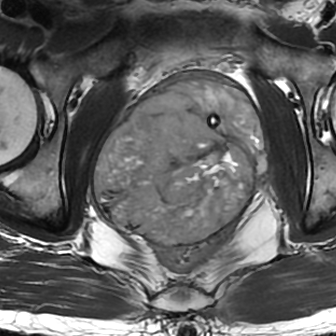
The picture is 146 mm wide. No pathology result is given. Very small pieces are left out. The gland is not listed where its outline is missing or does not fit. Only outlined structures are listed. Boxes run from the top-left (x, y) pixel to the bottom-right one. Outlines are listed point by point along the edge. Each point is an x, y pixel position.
Findings: Axial T2W image from a prostate MRI. Level: mid-gland. The prostate appears in 2 pieces: box (91, 88) to (257, 243); outline 211,78 232,85 245,96 263,132 263,150 211,110 207,102 207,80. The periprostatic fat is at (150, 66). It is outlined anterior to the prostate. In the midline the fat in front of the gland is 13 mm thick. The lesion lies in the gland on both sides of the midline, in 2 parts on this slice: box (91, 88) to (257, 243); (218, 83). It occupies about 95% of the gland on this slice. The gland measures 75 mm transverse by 72 mm anteroposterior on this slice.